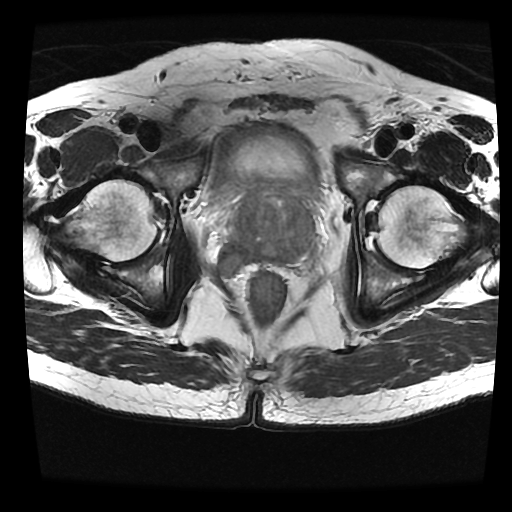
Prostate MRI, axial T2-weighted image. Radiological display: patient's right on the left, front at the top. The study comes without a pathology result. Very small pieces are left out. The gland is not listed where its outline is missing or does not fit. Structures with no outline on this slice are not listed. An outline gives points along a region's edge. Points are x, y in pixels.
The prostate gland is at outline (262, 188) (286, 190) (304, 203) (316, 224) (315, 250) (307, 262) (287, 268) (258, 266) (235, 285) (224, 285) (212, 272) (212, 254) (232, 231) (237, 203). The periprostatic adipose tissue appears in 2 pieces: outline (199, 197) (234, 204) (228, 235) (213, 248) (207, 271) (199, 266) (185, 229) (185, 213); outline (334, 185) (339, 186) (346, 202) (345, 218) (351, 239) (336, 270) (325, 275) (319, 254) (319, 228) (313, 214) (313, 201). It is outlined on both sides of the prostate. The lesion (right posterior gland): outline (235, 239) (253, 241) (256, 257) (235, 279) (223, 280) (217, 272) (216, 253) (224, 243).